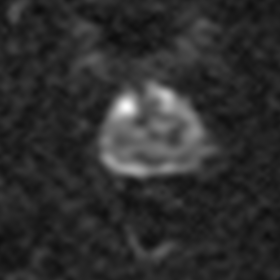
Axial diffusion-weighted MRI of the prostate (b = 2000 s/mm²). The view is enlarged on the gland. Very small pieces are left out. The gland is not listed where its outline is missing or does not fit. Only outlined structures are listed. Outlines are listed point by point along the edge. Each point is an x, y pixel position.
{"prostate gland": "outline 127,72 173,77 195,90 226,144 225,159 215,168 166,177 101,172 91,158 86,123 96,94", "lesion": "right side of the gland; outline 123,81 137,81 152,103 146,133 131,142 108,135 108,100"}